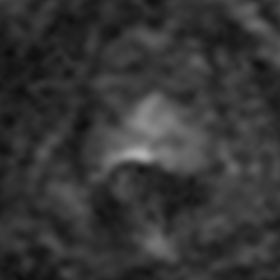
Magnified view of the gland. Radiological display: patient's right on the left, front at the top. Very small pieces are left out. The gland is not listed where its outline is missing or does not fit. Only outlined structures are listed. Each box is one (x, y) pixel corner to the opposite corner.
Prostate MRI, high b-value DWI (b = 1500). Prostate gland: box (82, 85) to (222, 183). This slice has no outlined lesion.